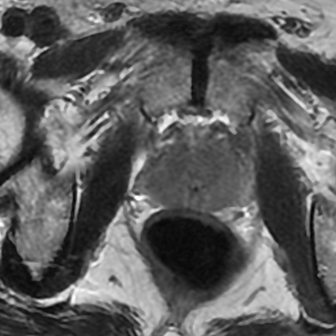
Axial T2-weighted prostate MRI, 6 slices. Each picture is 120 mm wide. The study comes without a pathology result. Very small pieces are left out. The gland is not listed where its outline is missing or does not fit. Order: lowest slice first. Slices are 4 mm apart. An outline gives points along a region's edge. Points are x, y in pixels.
Picture 1, mid-gland. The prostate is at outline 212,120 226,124 258,154 260,200 248,210 198,215 139,204 134,174 152,141 171,129. The lesion (right side of the gland, crossing the midline): outline 176,139 188,144 194,158 208,145 226,154 221,164 223,178 213,191 202,189 191,169 188,172 181,184 184,209 158,203 142,183 142,170 150,159.
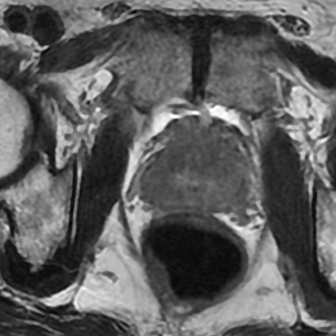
Picture 2, mid-gland. Prostate: outline 186,114 222,116 247,130 260,172 249,210 159,217 134,202 130,178 141,154. The lesion (right side of the gland, crossing the midline): outline 188,131 229,139 235,145 233,159 212,171 176,175 172,196 162,203 148,202 137,186 140,168 151,159 169,164 166,145.
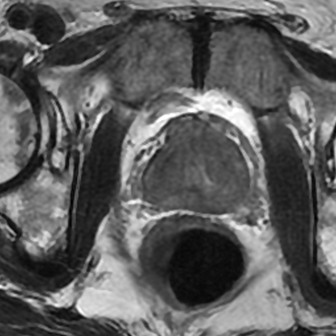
Picture 3, mid-gland. The prostate is at outline 200,111 230,120 259,155 260,201 251,220 151,211 134,197 132,169 146,142 172,120. The lesion lies in the gland on both sides of the midline, in 2 parts on this slice: outline 172,140 187,147 183,191 159,203 147,202 144,183 148,160; outline 200,132 221,138 229,135 244,153 244,165 216,190 206,186 201,158 191,149.
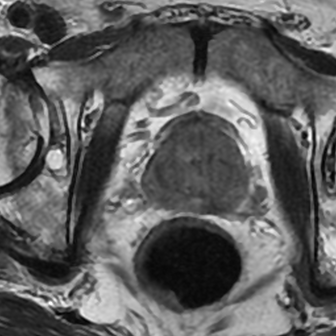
Picture 4, mid-gland. Position of the prostate: outline 197,109 226,115 249,142 260,173 259,197 236,215 155,209 134,192 151,137. The lesion (left side of the gland, crossing the midline, in 2 parts on this slice): outline 171,154 188,168 188,187 178,194 164,190 156,180 156,163; outline 190,121 221,129 238,143 250,171 250,191 242,201 224,210 209,207 201,178 206,157 201,152 184,153 171,144 172,130.
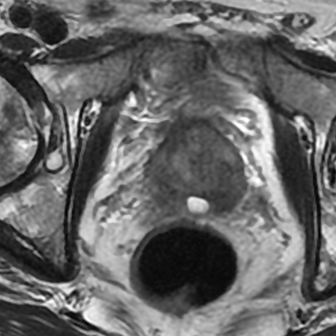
Picture 5, base. Position of the prostate: outline 176,113 209,118 243,152 252,196 240,212 220,220 171,217 147,199 142,161. The lesion is in the left side of the gland, in 2 parts on this slice, not all on that side, at outline 179,115 187,121 189,146 164,158 164,134; outline 222,164 245,170 246,191 234,207 225,212 214,212 206,189 218,180.
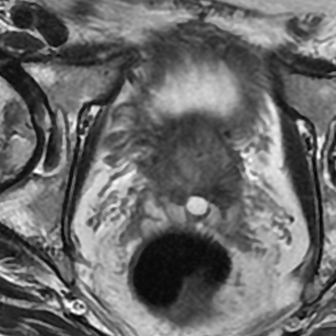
Picture 6, base. Prostate: outline 192,116 217,120 248,156 253,191 237,213 194,217 167,208 155,191 154,149 174,124. The lesion lies in the left side of the gland, crossing the midline: outline 201,119 221,135 226,163 239,161 243,168 238,199 229,209 218,206 196,188 204,162 200,151 184,139 184,131.
- Largest cross-section: about 45 x 39 mm (transverse x anteroposterior).
- The lesion is in the gland on both sides of the midline, mid-gland to base, on pictures 1 to 6, largest on picture 4, about 10 mL.
- Outlined periprostatic adipose tissue: about 18 mL, or 0.6 times the gland's volume.